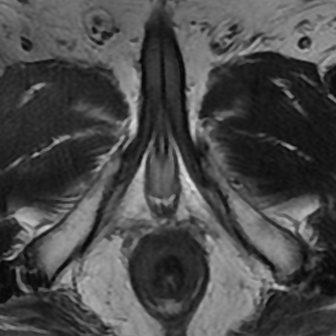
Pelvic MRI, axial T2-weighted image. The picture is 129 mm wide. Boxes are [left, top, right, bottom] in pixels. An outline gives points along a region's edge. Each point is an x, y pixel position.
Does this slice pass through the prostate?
This slice does not pass through the prostate. The slice lies below the apex of the gland.